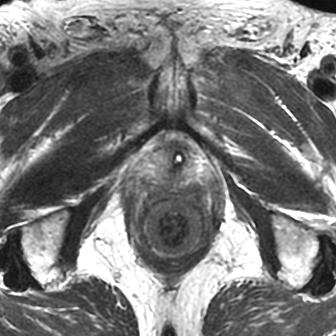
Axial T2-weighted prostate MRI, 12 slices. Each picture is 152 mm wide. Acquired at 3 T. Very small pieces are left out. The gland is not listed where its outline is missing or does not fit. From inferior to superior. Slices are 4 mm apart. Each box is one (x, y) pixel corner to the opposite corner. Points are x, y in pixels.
Picture 1, apex. Position of the prostate gland: box (142, 144) to (206, 186).
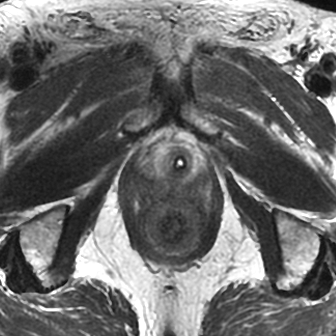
Picture 2, apex. The periprostatic adipose tissue is at (162, 132).
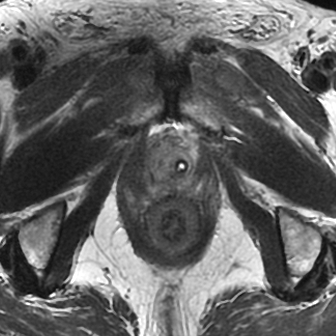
Picture 3, apex. The periprostatic adipose tissue is at (165, 125). The lesion is in the gland on both sides of the midline, at box (148, 135) to (198, 184).
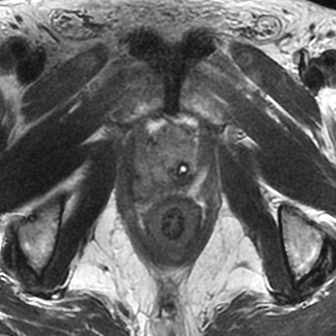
Picture 4, apex. Periprostatic adipose tissue: (152, 124). The lesion is in the gland on both sides of the midline, at box (148, 129) to (196, 184).
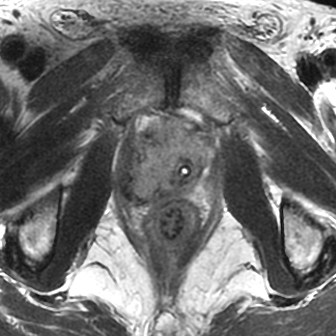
Picture 5, mid-gland. The periprostatic adipose tissue is at (144, 119). The lesion is in the gland on both sides of the midline, at box (135, 122) to (209, 199).
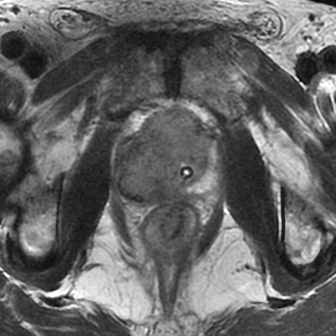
Picture 6, mid-gland. Position of the periprostatic adipose tissue: (144, 110). The lesion (right side of the gland, crossing the midline): box (118, 112) to (210, 200).
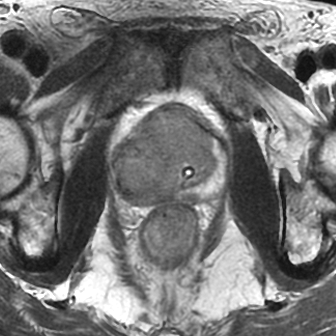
Picture 7, mid-gland. The periprostatic adipose tissue is at (191, 98). The lesion (gland on both sides of the midline): box (114, 106) to (217, 203).
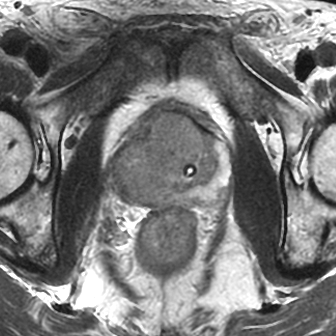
Picture 8, mid-gland. Periprostatic adipose tissue: (197, 90). The lesion is in the gland on both sides of the midline, at box (112, 115) to (214, 203).
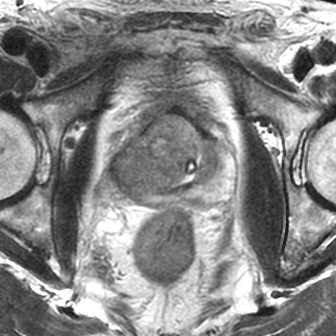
Picture 9, base. Position of the periprostatic adipose tissue: (144, 81). The lesion (gland on both sides of the midline): box (111, 105) to (218, 202).
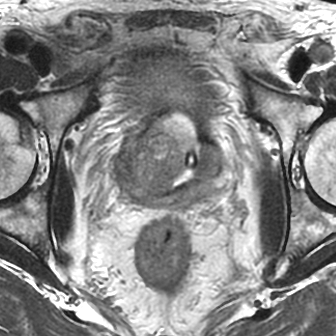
Picture 10, base. Periprostatic adipose tissue: right part (93, 195); left part (247, 157). The lesion (right side of the gland): box (116, 126) to (181, 193).
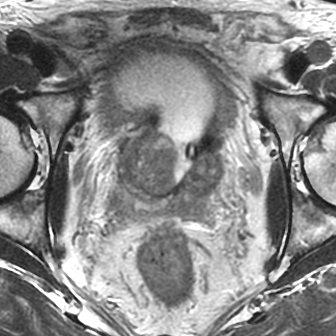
Picture 11, base. The prostate gland is at box (119, 129) to (222, 199).
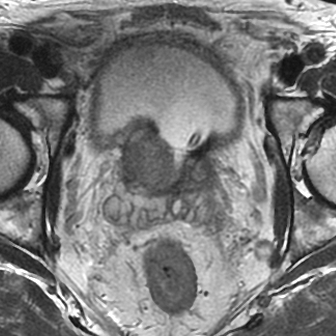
Picture 12, base. Prostate gland: box (122, 128) to (217, 200).
- The gland measures 57 x 48 x 48 mm (transverse x anteroposterior x craniocaudal), with an outlined volume of about 56 mL.
- The lesion is in the gland on both sides of the midline, apex to base, on pictures 3 to 10, about 30 mL.